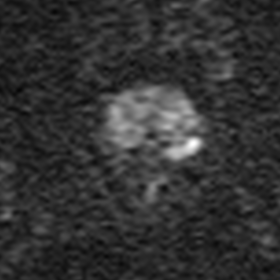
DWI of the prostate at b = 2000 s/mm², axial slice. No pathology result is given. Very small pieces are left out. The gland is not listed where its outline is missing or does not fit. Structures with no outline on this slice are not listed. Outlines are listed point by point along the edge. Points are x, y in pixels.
Position of the prostate: outline 141,73 181,81 205,102 212,139 196,163 138,164 100,143 92,125 96,98 117,81. The lesion (left posterior gland): outline 187,129 199,130 204,135 204,142 195,155 184,159 162,159 153,151 157,141. It is hyperintense to the adjacent prostate tissue.